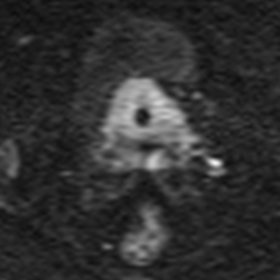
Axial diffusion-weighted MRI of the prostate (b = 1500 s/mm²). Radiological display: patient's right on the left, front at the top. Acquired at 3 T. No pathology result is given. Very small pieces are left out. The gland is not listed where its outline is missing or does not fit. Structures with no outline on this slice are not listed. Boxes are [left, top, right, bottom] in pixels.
- Prostate: box [93, 65, 207, 175].
- This slice has no outlined lesion.